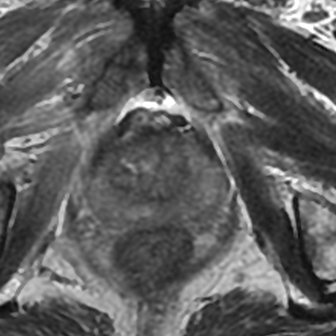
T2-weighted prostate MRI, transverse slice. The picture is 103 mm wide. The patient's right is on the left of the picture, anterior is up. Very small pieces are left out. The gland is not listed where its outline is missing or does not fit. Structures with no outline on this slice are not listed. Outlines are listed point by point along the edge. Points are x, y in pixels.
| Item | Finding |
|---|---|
| Prostate | outline 136,107 180,112 207,129 234,176 232,204 218,227 145,239 95,216 82,187 85,159 |
| Central gland | outline 150,129 177,130 200,153 194,183 161,199 127,195 116,180 120,149 |
| Periprostatic fat | outline 148,86 171,90 188,114 137,108 120,119 115,118 115,109 124,98; anterior to the gland |
| Lesion | left posterior peripheral zone, crossing the midline; outline 189,189 197,189 205,195 202,212 159,235 148,235 138,230 138,221 143,215 152,212 159,201; 23 x 10 mm |